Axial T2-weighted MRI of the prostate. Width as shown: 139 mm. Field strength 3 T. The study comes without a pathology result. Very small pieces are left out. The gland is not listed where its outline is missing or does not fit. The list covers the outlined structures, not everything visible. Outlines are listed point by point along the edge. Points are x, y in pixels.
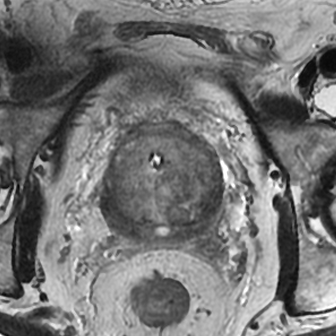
{"prostate gland": "outline 153,120 186,122 199,129 223,172 226,199 220,218 203,235 181,244 130,239 108,210 108,152 124,133", "central gland": "outline 140,130 183,134 212,157 220,195 204,222 183,230 156,230 128,219 115,199 114,156 119,143", "periprostatic fat": "outline 123,72 142,90 163,94 192,73 212,73 233,94 264,162 271,197 271,228 251,253 226,254 218,246 227,198 219,163 197,130 172,121 141,125 111,149 106,195 111,235 104,244 71,252 53,235 48,193 67,136 95,95; anterior to and on both sides of the gland; 12 mm thick in the anterior midline", "lesion": "none outlined", "central gland share": "about 70% of the gland's area"}